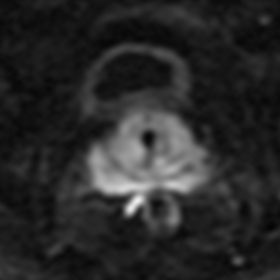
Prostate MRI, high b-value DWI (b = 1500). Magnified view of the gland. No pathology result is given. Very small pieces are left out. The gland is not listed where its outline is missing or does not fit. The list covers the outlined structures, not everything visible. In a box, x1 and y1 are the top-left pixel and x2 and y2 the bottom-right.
The prostate gland is at box x1=87 y1=100 x2=210 y2=196. No lesion is outlined on this slice.